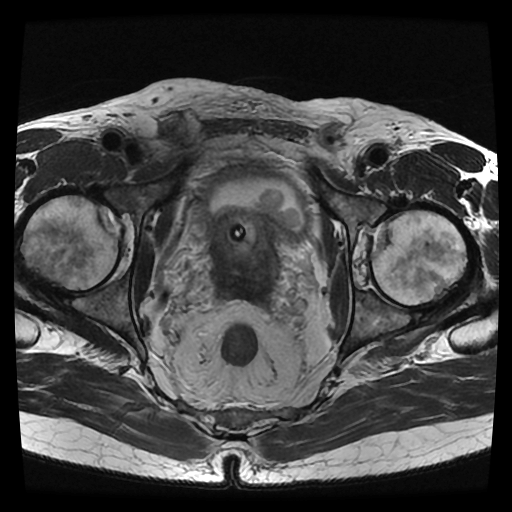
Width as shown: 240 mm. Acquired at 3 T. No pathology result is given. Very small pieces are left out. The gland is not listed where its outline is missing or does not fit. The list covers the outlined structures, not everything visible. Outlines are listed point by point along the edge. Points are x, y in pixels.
{"study": "T2-weighted prostate MRI, transverse slice", "level": "mid-gland", "prostate": "outline 222,209 253,212 269,223 282,265 269,301 271,312 241,300 223,301 214,288 210,241 215,214", "central gland": "outline 233,210 251,217 260,228 260,240 247,255 213,249 216,218", "periprostatic fat": "outline 188,192 197,192 207,203 208,279 213,303 187,320 173,335 162,355 156,355 150,347 149,335 160,257 171,229 173,208; outline 317,225 323,228 325,250 325,274 320,289 320,302 330,324 330,334 324,346 306,363 305,335 298,323 277,305 276,300 286,280 286,262 282,246 302,240; on both sides of the gland", "lesion": "posterior peripheral zone on both sides of the midline; outline 257,248 272,251 279,260 266,305 244,297 225,298 215,283 215,253 245,254; 34 x 26 mm; about 50% of the gland's cross-section", "central gland share": "about 30% of the gland's area"}